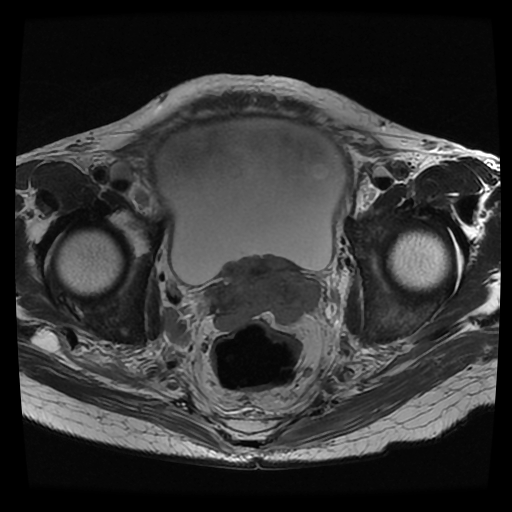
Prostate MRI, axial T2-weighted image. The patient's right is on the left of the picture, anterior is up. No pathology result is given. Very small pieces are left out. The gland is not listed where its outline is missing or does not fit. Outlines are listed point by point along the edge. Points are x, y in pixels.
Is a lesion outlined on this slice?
Yes, one.
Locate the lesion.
Outline (278, 255) (321, 285) (324, 293) (315, 304) (282, 320) (264, 318) (223, 327) (204, 303) (205, 289) (232, 264).
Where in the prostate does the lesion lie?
In the prostate region, across the midline.